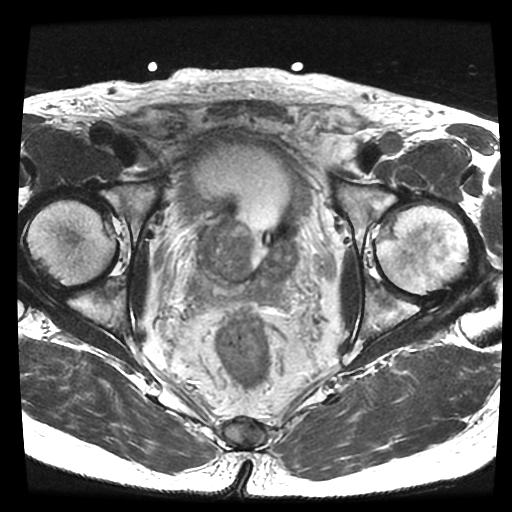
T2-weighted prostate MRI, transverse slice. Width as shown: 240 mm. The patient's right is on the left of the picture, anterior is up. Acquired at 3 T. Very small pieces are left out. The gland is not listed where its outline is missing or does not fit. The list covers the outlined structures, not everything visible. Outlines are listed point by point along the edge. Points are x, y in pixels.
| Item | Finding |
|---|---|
| Level | base |
| Prostate gland | outline 223,217 241,218 253,231 267,228 284,233 297,247 292,273 276,282 239,285 223,285 209,276 199,259 199,239 210,223 |
| Lesion | none outlined |